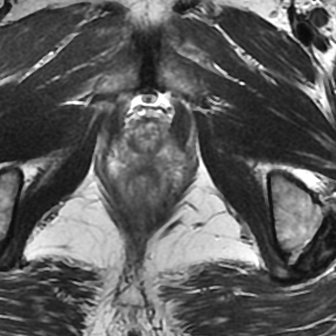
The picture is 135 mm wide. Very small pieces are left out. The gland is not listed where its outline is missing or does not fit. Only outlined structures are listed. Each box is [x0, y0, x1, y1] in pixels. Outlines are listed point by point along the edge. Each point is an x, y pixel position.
T2-weighted prostate MRI, transverse slice. This slice is at the apex. Position of the prostate gland: box [128, 118, 167, 153]. The periprostatic fat is at outline 144,91 162,92 177,106 177,118 170,128 165,128 158,119 146,118 130,129 123,129 122,111 126,101. It lies anterior to the gland. No lesion is outlined on this slice.